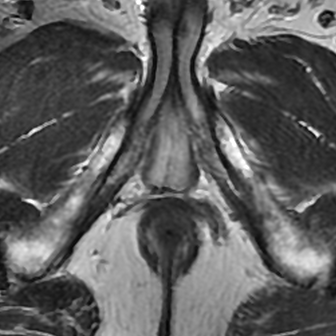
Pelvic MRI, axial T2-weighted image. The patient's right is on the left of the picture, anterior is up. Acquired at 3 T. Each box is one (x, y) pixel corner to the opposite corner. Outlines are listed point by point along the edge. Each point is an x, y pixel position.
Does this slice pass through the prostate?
This slice does not pass through the prostate. The slice is inferior to the prostate apex.